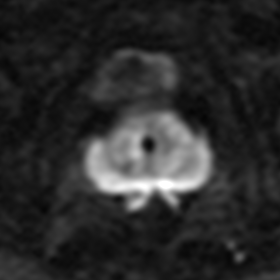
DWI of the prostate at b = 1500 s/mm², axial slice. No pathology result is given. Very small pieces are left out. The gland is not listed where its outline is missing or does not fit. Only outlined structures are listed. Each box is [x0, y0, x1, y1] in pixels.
The prostate is at box [84, 104, 214, 199]. This slice has no outlined lesion.